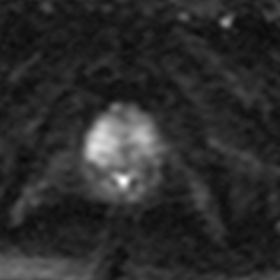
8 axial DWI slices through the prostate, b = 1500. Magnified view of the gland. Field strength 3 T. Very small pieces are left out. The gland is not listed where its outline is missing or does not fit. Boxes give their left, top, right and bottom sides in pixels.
Picture 1. Position of the prostate gland: box left=76, top=96, right=174, bottom=195.
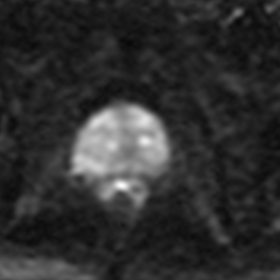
Picture 2. The prostate gland is at box left=63, top=96, right=175, bottom=182.
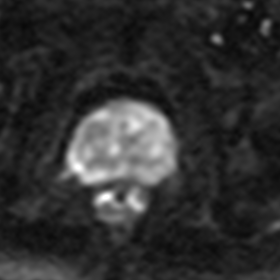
Picture 3. Prostate gland: box left=60, top=90, right=184, bottom=188.
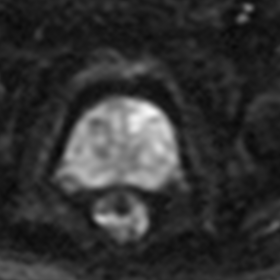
Picture 4. The prostate gland is at box left=54, top=90, right=187, bottom=198.
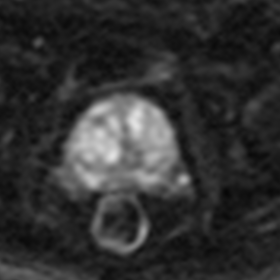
Picture 5. The prostate gland is at box left=57, top=86, right=194, bottom=201.
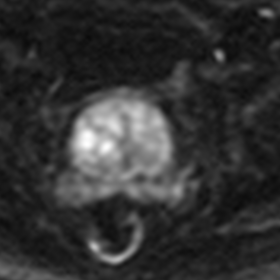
Picture 6. Prostate gland: box left=60, top=90, right=175, bottom=188. The lesion is in the right side of the gland, at box left=70, top=121, right=124, bottom=163.
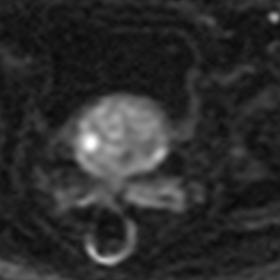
Picture 7. Position of the prostate gland: box left=66, top=90, right=175, bottom=185. The lesion is in the right side of the gland, at box left=73, top=125, right=108, bottom=160.
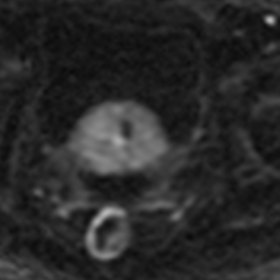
Picture 8. Position of the prostate gland: box left=57, top=96, right=171, bottom=182.
{"lesion": "right side of the gland; pictures 6 to 7, largest on picture 6; hyperintense to the adjacent tissue on picture 6"}